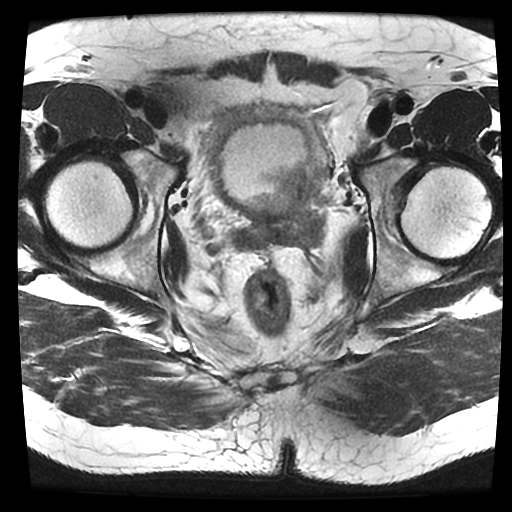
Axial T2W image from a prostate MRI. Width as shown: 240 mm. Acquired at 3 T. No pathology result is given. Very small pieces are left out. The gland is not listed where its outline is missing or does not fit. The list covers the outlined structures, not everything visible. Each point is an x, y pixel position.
{"lesion": "prostate region, mostly left of the midline; (300, 225); 58 x 36 mm"}